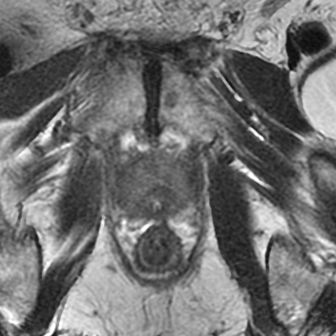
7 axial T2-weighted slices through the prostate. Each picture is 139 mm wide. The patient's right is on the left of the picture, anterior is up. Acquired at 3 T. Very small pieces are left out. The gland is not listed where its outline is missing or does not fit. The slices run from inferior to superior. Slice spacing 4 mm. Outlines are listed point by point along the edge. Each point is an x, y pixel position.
Picture 1, apex. Lesion 1 is in the right side of the gland, at outline 141,155 148,156 152,160 152,168 142,180 131,187 127,209 118,210 115,184 117,173 124,164.
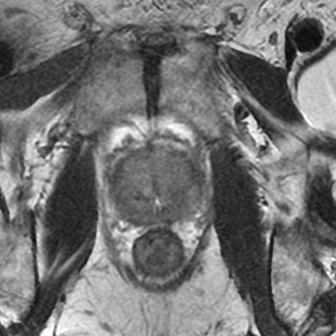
Picture 2, mid-gland. Lesion 1 lies in the right posterior gland: outline 124,185 133,185 147,195 154,196 155,207 145,216 129,211 118,198 118,192. Lesion 2 is in the left posterior gland, at outline 189,181 197,181 204,190 203,205 195,214 183,213 172,202 173,192.
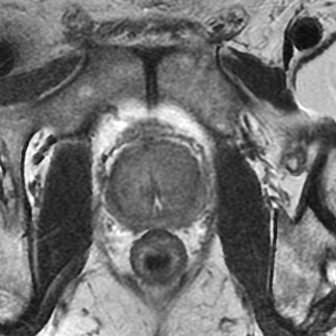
Picture 3, mid-gland. The central gland is at outline 155,139 175,142 196,157 200,178 182,211 140,219 117,207 112,169 121,150.
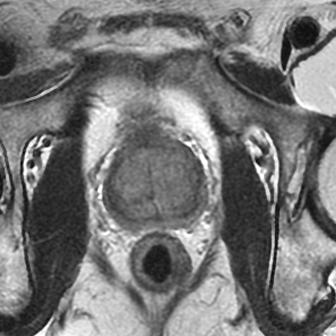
Picture 4, mid-gland. Position of the prostate: outline 141,132 176,140 205,169 207,206 182,230 145,233 130,227 109,200 105,180 110,159 125,141.
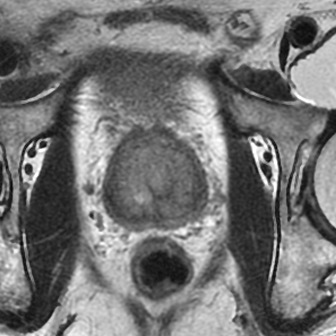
Picture 5, mid-gland. Position of the prostate: outline 137,125 170,133 193,151 207,190 206,205 195,219 148,229 106,220 102,167 122,135.
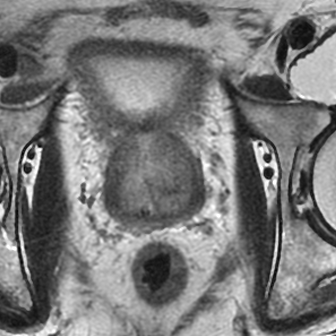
Picture 6. The prostate is at outline 145,129 171,131 187,144 204,175 205,198 190,219 178,224 125,230 107,215 102,174 116,140.
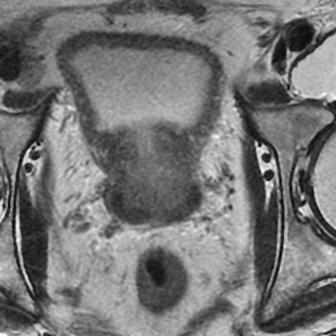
Picture 7. Position of the prostate: outline 141,123 189,129 207,154 207,200 172,224 128,226 101,199 111,141.
Largest cross-section: about 43 x 42 mm (transverse x anteroposterior). Lesion 1 is in the right side of the gland, apex to mid-gland, on pictures 1 to 2, largest on picture 1 (25 x 12 mm), about 1.3 mL; mildly hypointense to the adjacent tissue on picture 1. Lesion 2 is in the left posterior gland, mid-gland, on picture 2 (14 x 13 mm), about 0.6 mL.